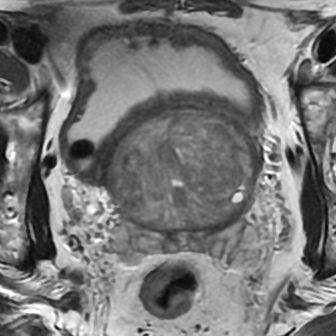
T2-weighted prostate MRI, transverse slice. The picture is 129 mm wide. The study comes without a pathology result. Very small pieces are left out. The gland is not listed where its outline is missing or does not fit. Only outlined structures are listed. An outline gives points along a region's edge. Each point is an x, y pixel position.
Level: base. The prostate is at outline 163,103 203,106 240,124 253,138 264,155 264,181 257,207 243,221 212,237 158,237 133,231 108,208 100,194 107,154. The central gland is at outline 163,103 203,106 240,124 253,138 264,155 264,181 257,207 243,221 212,237 158,237 133,231 108,208 100,194 107,154. No lesion is outlined on this slice.